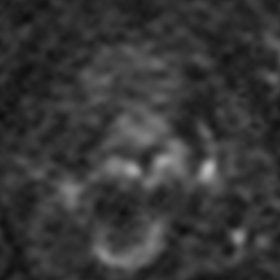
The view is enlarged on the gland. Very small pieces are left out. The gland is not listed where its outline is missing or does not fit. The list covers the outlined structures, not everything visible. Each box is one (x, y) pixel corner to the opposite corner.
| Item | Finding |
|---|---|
| Study | Prostate MRI, high b-value DWI (b = 1500) |
| Prostate gland | box (72, 93) to (203, 202) |
| Lesion | none outlined |